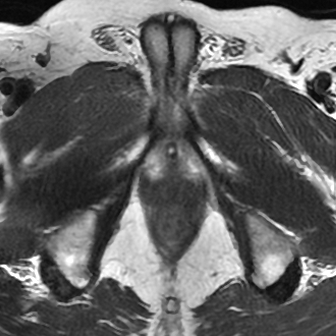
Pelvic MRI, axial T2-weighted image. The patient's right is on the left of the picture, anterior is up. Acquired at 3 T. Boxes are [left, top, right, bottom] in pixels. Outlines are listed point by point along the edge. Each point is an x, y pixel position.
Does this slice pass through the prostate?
This slice does not pass through the prostate. The slice is inferior to the prostate apex.